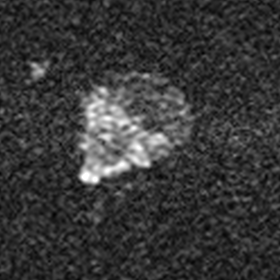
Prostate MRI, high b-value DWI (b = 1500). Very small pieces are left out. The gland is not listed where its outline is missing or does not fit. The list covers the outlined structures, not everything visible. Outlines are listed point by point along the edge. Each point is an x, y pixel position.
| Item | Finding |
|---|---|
| Prostate | outline 103,71 161,71 204,112 204,129 170,163 129,179 109,179 100,192 90,193 73,178 78,164 73,144 78,119 75,96 99,86 |
| Lesion | right side of the gland, crossing the midline; outline 108,87 129,100 132,112 149,129 172,136 175,144 168,156 129,174 112,174 95,186 88,186 78,175 82,171 80,101; about 50% of the gland's cross-section; markedly hyperintense to the adjacent tissue |